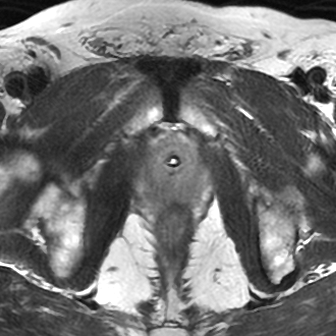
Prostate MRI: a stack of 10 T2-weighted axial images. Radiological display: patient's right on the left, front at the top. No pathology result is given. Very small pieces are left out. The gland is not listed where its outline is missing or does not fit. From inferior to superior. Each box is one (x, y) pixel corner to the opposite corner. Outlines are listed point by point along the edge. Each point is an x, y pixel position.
Picture 1, apex. Prostate gland: box (133, 131) to (211, 220). The lesion lies in the left posterior gland: box (173, 175) to (209, 208).
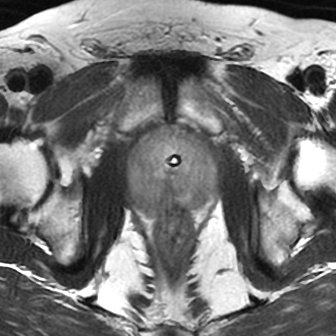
Picture 2, apex. Position of the prostate gland: box (124, 122) to (222, 220). The lesion (right side of the gland, crossing the midline): box (127, 127) to (209, 214).
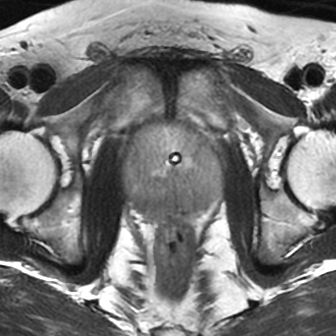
Picture 3, apex. The prostate gland is at box (119, 118) to (229, 225). The lesion lies in the left side of the gland, crossing the midline: box (128, 133) to (226, 220).
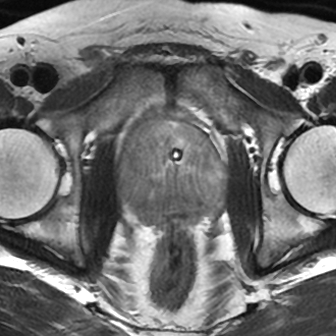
Picture 4. Prostate gland: box (113, 113) to (231, 234). The lesion lies in the right central gland, crossing the midline: box (126, 120) to (207, 229).
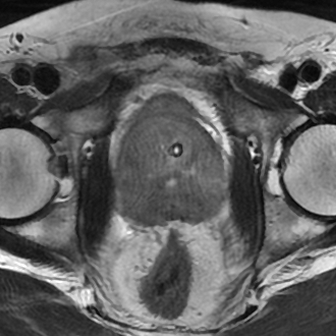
Picture 5, mid-gland. Position of the prostate gland: box (111, 93) to (228, 228). The lesion lies in the right posterior gland, crossing the midline: box (117, 128) to (205, 223).
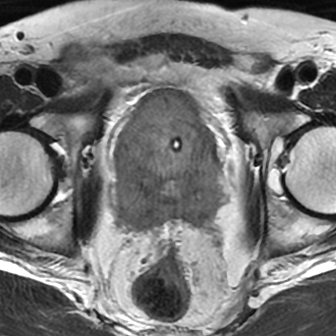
Picture 6, mid-gland. Prostate gland: box (113, 87) to (231, 234). The lesion lies in the posterior peripheral zone on both sides of the midline: box (117, 143) to (224, 227).
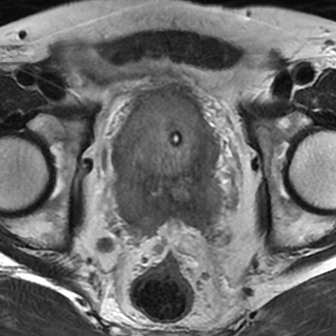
Picture 7, mid-gland. Prostate gland: box (111, 84) to (223, 242). The lesion is in the posterior peripheral zone on both sides of the midline, at outline 204,128 213,130 217,139 215,230 204,231 173,217 132,228 119,191 123,181 134,173 163,181 186,176 199,157.
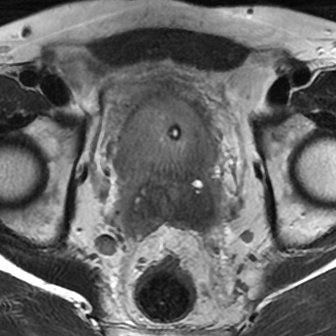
Picture 8, base. Prostate gland: box (112, 90) to (221, 237). The lesion (prostate region, across the midline): box (126, 179) to (214, 237).
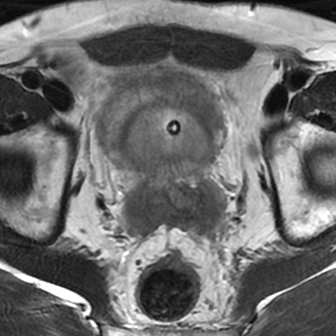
Picture 9, base. The prostate gland is at box (117, 101) to (225, 237). The lesion lies in the prostate region, across the midline: box (124, 179) to (225, 237).
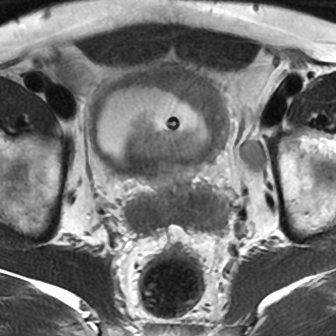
Picture 10. The lesion is in the prostate region, across the midline, at box (123, 183) to (235, 237).
- The lesion is in the posterior gland on both sides of the midline, on pictures 1 to 10; mildly hypointense to the adjacent tissue on picture 5.